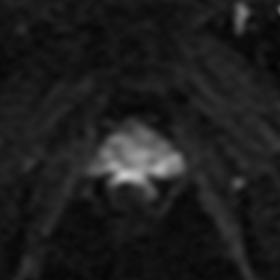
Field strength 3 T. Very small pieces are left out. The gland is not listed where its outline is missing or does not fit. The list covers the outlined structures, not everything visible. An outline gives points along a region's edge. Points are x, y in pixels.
{"study": "Axial diffusion-weighted MRI of the prostate (b = 1500 s/mm²)", "prostate": "outline (125, 114) (152, 115) (196, 144) (205, 157) (197, 183) (167, 195) (117, 195) (92, 184) (87, 179) (87, 142) (103, 122)", "lesion": "left posterior gland; outline (162, 148) (182, 148) (195, 158) (190, 175) (178, 185) (146, 179) (146, 157); hyperintense to the adjacent tissue"}